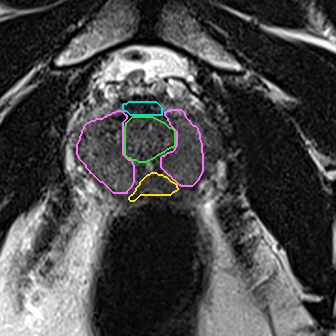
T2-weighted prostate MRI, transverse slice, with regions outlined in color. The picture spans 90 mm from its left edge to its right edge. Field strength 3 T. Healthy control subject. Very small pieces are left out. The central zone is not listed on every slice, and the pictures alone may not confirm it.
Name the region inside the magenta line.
The peripheral zone (PZ).
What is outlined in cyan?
The anterior fibromuscular stroma.
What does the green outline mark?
The transition zone (TZ).
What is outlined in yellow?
The central zone (CZ).
The gland measures 35 mm transverse by 27 mm anteroposterior on this slice. About 20% of the gland's area here is transition zone.